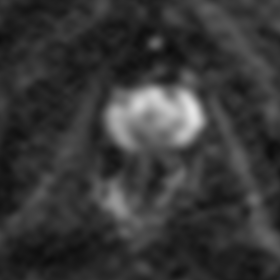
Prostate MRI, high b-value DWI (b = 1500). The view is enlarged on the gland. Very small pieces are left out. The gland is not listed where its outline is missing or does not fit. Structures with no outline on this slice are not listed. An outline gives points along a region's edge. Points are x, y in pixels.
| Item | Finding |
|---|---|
| Prostate | outline (112, 79) (192, 79) (218, 109) (213, 153) (188, 170) (111, 164) (100, 152) (100, 96) |
| Lesion | none outlined |